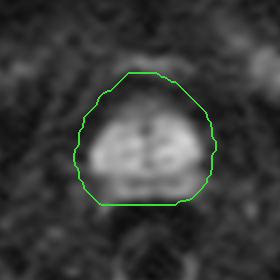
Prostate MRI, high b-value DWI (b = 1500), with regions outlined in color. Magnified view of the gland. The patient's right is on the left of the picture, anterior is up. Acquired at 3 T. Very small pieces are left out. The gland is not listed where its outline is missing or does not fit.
Outlined in green: the prostate gland.